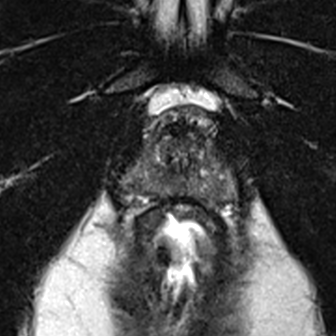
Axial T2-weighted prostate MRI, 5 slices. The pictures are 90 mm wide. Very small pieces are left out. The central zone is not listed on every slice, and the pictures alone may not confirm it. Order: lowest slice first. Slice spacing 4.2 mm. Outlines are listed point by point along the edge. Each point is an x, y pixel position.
Picture 1. Position of the peripheral zone (PZ): outline (151, 142) (158, 146) (156, 159) (160, 164) (180, 173) (191, 173) (194, 168) (203, 166) (208, 154) (214, 153) (221, 166) (220, 185) (199, 200) (151, 188) (143, 175) (143, 157).
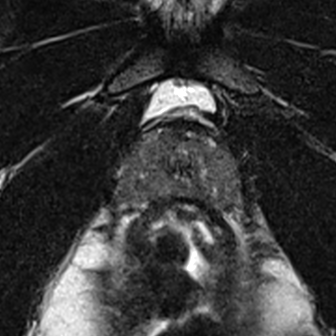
Picture 2. The peripheral zone (PZ) is at outline (149, 131) (159, 134) (152, 143) (152, 163) (169, 179) (192, 179) (200, 175) (208, 167) (208, 152) (201, 139) (210, 138) (231, 157) (238, 170) (238, 200) (214, 207) (192, 189) (178, 188) (148, 205) (128, 203) (119, 190) (119, 176) (132, 149).
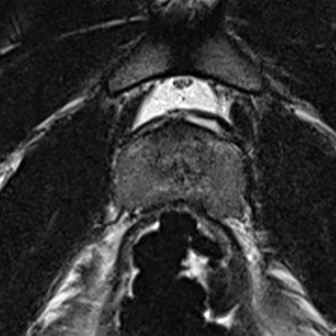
Picture 3. Peripheral zone (PZ): right part outline (140, 135) (154, 142) (156, 177) (168, 187) (154, 203) (134, 209) (121, 201) (115, 175) (119, 153); left part outline (213, 140) (239, 149) (244, 157) (246, 208) (235, 216) (217, 213) (203, 194) (203, 185) (212, 180).
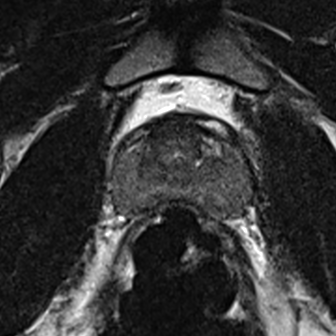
Picture 4. The central zone (CZ) is at outline (148, 157) (158, 166) (201, 166) (213, 157) (219, 157) (220, 174) (211, 185) (168, 187) (157, 183) (143, 171) (141, 161).
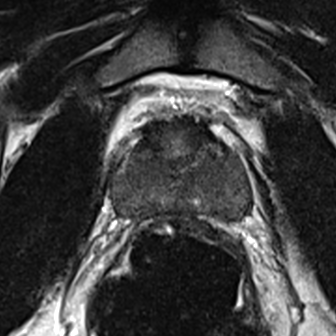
Picture 5. Central zone (CZ): outline (138, 149) (148, 149) (161, 157) (176, 173) (200, 172) (207, 170) (214, 159) (227, 159) (235, 168) (234, 187) (219, 198) (147, 194) (128, 175) (130, 161).
At its widest the gland measures about 36 mm transverse by 24 mm anteroposterior. About 20% of the outlined gland is transition zone.